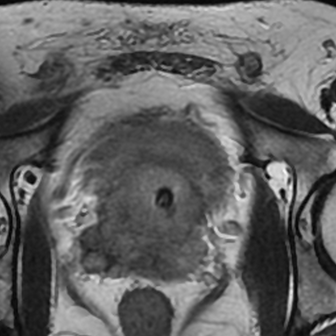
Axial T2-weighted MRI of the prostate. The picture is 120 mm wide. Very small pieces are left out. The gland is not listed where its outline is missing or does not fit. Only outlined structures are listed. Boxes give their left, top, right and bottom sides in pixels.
{"level": "base", "prostate gland": "box left=65, top=158, right=219, bottom=292", "lesion": "right side of the gland, crossing the midline; box left=76, top=186, right=168, bottom=282; 38 x 30 mm; about 35% of the gland's cross-section; mildly hypointense to the adjacent tissue"}